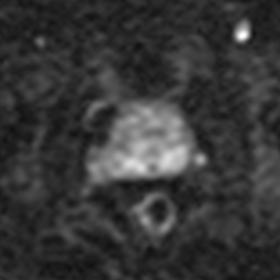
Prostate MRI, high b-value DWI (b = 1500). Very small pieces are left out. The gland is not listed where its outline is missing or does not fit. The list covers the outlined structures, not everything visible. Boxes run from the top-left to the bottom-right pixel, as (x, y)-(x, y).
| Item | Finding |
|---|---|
| Prostate gland | box (76, 93)-(208, 193) |
| Lesion | none outlined |